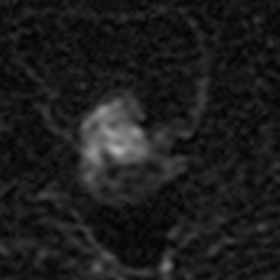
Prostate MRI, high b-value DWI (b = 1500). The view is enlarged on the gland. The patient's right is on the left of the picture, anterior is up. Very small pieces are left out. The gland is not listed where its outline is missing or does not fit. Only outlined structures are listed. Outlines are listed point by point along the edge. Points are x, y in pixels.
Findings: Prostate gland: outline 107,92 139,93 175,129 185,149 185,165 175,186 146,200 110,200 81,189 75,119. The lesion lies in the gland on both sides of the midline: outline 107,105 138,108 175,152 174,161 158,170 122,164 92,180 84,159 87,137 94,113. It takes up about 50% of the gland's cross-section. It is markedly hyperintense to the adjacent prostate tissue.